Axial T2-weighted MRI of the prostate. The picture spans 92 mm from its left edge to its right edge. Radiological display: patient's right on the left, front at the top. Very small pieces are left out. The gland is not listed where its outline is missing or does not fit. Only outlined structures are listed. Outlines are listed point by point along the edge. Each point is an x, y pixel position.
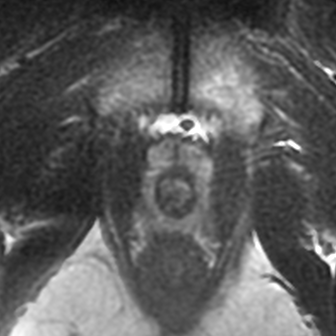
- The slice passes through the prostate at the apex.
- The prostate gland is at outline 161,137 204,140 219,165 205,220 178,241 150,236 138,204 141,157.
- Position of the central gland: outline 165,165 185,165 197,184 192,211 180,218 163,216 154,203 154,183.
- Position of the periprostatic fat: outline 158,108 209,111 229,127 221,140 136,137 133,119. It is outlined anterior to the prostate. Anterior midline fat thickness: 8 mm.
- No lesion is outlined on this slice.